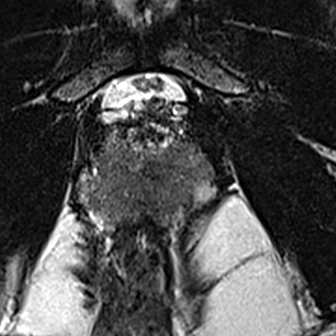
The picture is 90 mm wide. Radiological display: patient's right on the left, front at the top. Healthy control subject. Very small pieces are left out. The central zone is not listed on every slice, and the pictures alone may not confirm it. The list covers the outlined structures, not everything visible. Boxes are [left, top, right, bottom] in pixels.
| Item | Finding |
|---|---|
| Study | Axial T2W image from a prostate MRI |
| Peripheral zone (PZ) | right box [84, 144, 132, 224]; left box [156, 144, 207, 220] |
| Transition zone | box [119, 148, 168, 194] |
| Anterior fibromuscular stroma (AFMS) | box [118, 125, 168, 144] |
| Transition zone share | about 25% of the gland's area |